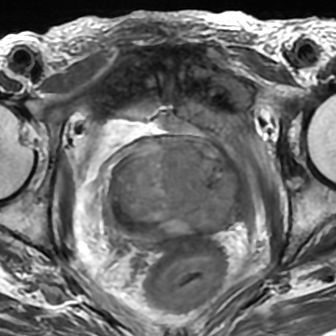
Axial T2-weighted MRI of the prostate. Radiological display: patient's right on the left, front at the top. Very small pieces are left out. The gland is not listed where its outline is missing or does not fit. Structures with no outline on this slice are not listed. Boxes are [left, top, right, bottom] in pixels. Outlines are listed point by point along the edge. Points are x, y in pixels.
This slice is at the mid-gland. Position of the prostate gland: box [108, 135, 246, 249]. Position of the central gland: box [112, 142, 177, 229]. The periprostatic adipose tissue is at outline 181,112 208,112 228,119 256,152 270,188 272,264 235,280 249,255 256,224 246,171 236,151 215,135 183,135 159,138 127,150 108,170 110,225 133,247 133,253 131,261 93,279 75,251 76,180 88,138 101,123 147,121. It lies anterior to and on both sides of the gland. The lesion lies in the left side of the gland, crossing the midline: box [161, 137, 242, 234]. It takes up about 50% of the gland's cross-section. Relative to the tissue around it, it is mildly hypointense.